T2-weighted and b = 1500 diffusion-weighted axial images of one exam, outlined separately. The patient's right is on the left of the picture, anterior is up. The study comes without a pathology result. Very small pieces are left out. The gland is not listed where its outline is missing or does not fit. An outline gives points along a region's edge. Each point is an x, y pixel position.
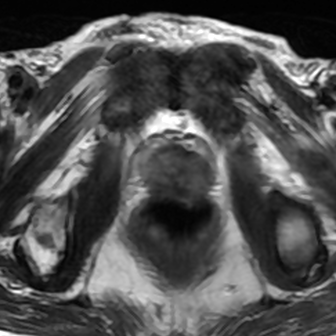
T2: lesion at outline 192,155 199,155 212,170 213,189 206,196 175,191 181,163.
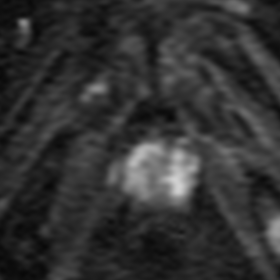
DWI: lesion at outline 170,142 200,166 201,183 167,210 162,201 162,167.
The lesion outlined on T2 is in the left side of the gland. The lesion outlined on DWI is in the left side of the gland. It is hyperintense on DWI.